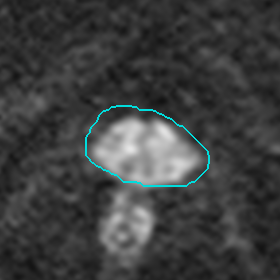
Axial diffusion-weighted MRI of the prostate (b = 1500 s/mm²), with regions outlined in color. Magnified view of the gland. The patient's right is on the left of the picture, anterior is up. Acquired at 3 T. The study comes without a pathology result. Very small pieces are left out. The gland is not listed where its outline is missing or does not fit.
- Outlined in cyan: the prostate.